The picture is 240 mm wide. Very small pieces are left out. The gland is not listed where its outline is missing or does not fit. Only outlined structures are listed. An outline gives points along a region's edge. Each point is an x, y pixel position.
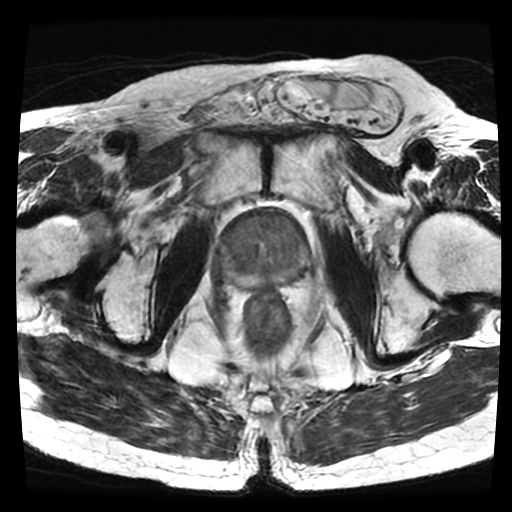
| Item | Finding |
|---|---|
| Study | Prostate MRI, axial T2-weighted image |
| Level | mid-gland |
| Prostate | outline 251,207 278,211 300,225 314,254 308,280 253,291 223,278 214,255 217,234 231,216 |
| Central gland | outline 255,209 281,215 296,227 302,253 289,272 254,279 229,263 222,247 224,229 234,218 |
| Periprostatic fat | outline 246,192 297,198 307,202 314,212 321,232 323,247 322,267 318,266 314,254 299,227 284,215 265,208 252,208 233,217 222,228 210,246 211,229 216,214 227,202 245,195; anterior to and on both sides of the gland, more on the left; 6 mm thick in the anterior midline |
| Lesion | none outlined |
| Central gland share | about 65% of the gland's area |